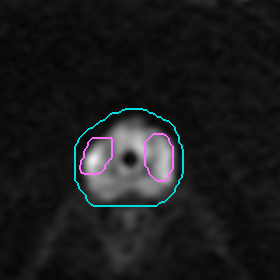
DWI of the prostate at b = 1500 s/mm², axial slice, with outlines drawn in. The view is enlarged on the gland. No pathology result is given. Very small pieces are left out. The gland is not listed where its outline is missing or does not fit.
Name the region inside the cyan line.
The prostate gland.
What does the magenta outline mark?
A lesion in the right side of the gland and a lesion in the left side of the gland.